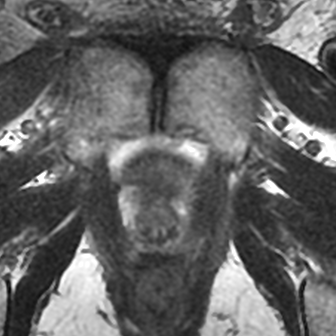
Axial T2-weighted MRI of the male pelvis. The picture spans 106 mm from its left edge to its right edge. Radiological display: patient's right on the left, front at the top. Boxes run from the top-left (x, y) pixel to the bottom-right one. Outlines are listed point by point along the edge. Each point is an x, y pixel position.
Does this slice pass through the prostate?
Yes.
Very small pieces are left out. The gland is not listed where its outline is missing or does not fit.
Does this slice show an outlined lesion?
Yes, one.
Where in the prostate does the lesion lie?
In the anterior gland on both sides of the midline.
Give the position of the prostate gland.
Outline 155,156 193,166 200,202 184,244 150,260 126,241 114,193 132,163.
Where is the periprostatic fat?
Outline 144,134 202,140 210,146 211,161 207,167 196,167 171,152 148,151 138,155 119,179 110,180 106,172 107,154.
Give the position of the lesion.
Outline 155,161 178,164 180,177 175,185 168,189 140,189 127,182 137,167.